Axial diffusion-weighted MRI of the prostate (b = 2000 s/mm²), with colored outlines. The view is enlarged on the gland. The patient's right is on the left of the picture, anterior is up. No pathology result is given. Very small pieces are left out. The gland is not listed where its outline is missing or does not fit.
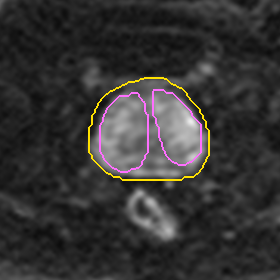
Outlines: The yellow line outlines the prostate. Magenta: a lesion in the gland on both sides of the midline, in 2 parts on this slice.